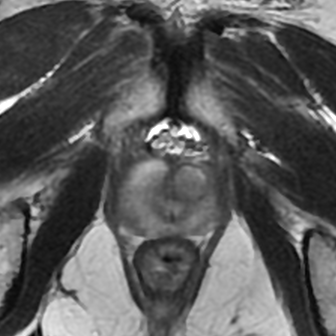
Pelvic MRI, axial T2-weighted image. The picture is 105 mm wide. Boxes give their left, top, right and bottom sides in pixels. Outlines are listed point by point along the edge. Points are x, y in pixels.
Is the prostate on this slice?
Yes.
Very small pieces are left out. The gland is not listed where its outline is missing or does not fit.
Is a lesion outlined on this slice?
No.
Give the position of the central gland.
Box left=150, top=165, right=206, bottom=224.
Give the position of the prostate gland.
Box left=114, top=155, right=224, bottom=240.
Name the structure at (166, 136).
The periprostatic adipose tissue.
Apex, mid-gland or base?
Apex.